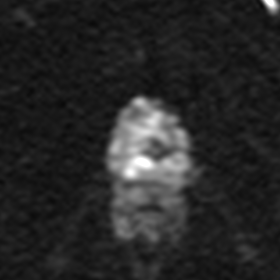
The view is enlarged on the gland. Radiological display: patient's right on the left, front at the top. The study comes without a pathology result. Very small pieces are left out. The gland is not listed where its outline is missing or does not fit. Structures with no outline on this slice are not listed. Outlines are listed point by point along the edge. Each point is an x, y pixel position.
Findings: Prostate MRI, high b-value DWI (b = 2000). Position of the prostate gland: outline 132,90 174,95 195,124 203,180 183,198 114,187 99,172 99,131 110,102. The lesion is in the right posterior gland, at outline 129,148 151,148 158,152 159,172 152,177 117,183 113,179 113,167. It is hyperintense to the adjacent prostate tissue.